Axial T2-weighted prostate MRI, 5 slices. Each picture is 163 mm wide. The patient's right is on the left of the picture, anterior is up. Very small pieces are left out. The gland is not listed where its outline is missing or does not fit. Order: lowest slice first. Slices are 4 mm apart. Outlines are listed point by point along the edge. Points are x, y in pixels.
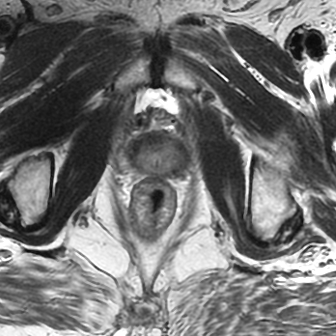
Picture 1, apex. The periprostatic adipose tissue is at outline (141, 82) (170, 89) (182, 104) (185, 126) (155, 118) (142, 118) (131, 125) (130, 101).
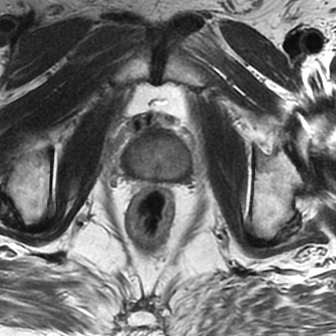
Picture 2, mid-gland. Periprostatic adipose tissue: outline (148, 78) (157, 85) (173, 81) (181, 87) (191, 107) (191, 118) (187, 123) (160, 115) (149, 115) (134, 121) (125, 119) (128, 95) (136, 82).
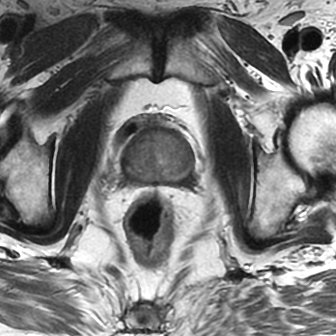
Picture 3, mid-gland. Position of the periprostatic adipose tissue: outline (173, 77) (181, 77) (193, 96) (214, 176) (213, 195) (206, 197) (199, 191) (192, 148) (187, 137) (172, 119) (153, 112) (136, 118) (117, 141) (121, 177) (117, 189) (108, 197) (97, 186) (96, 171) (113, 107) (132, 79) (145, 78) (155, 84).
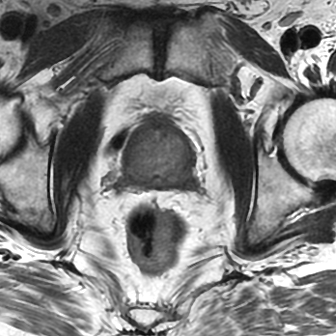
Picture 4, mid-gland. Periprostatic adipose tissue: outline (139, 72) (155, 82) (185, 76) (208, 93) (218, 115) (222, 154) (235, 195) (234, 221) (197, 194) (188, 140) (173, 126) (157, 122) (140, 126) (127, 148) (109, 222) (94, 222) (80, 212) (79, 187) (110, 95) (121, 81).
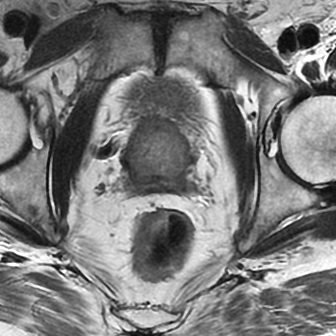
Picture 5. Periprostatic adipose tissue: outline (168, 63) (182, 63) (205, 75) (223, 105) (237, 167) (235, 233) (220, 236) (207, 228) (195, 207) (194, 150) (170, 120) (155, 114) (138, 123) (121, 156) (127, 202) (120, 229) (109, 238) (84, 235) (70, 222) (69, 183) (88, 140) (97, 101) (129, 66) (149, 65) (157, 70).
Summary: Largest cross-section on picture 5: 35 x 39 mm (transverse x anteroposterior). No lesion is outlined on any slice. Outlined periprostatic adipose tissue: about 34 mL, or 2.0 times the gland's volume.